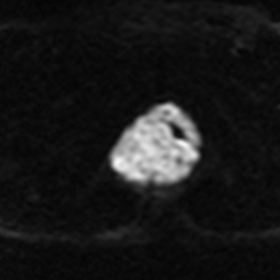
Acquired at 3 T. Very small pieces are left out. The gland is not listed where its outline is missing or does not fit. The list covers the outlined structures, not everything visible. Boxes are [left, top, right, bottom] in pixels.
- Prostate MRI, high b-value DWI (b = 2000).
- Prostate gland: box [104, 92, 212, 195].
- The lesion (gland on both sides of the midline): box [109, 99, 200, 185]. It takes up about 60% of the gland's cross-section.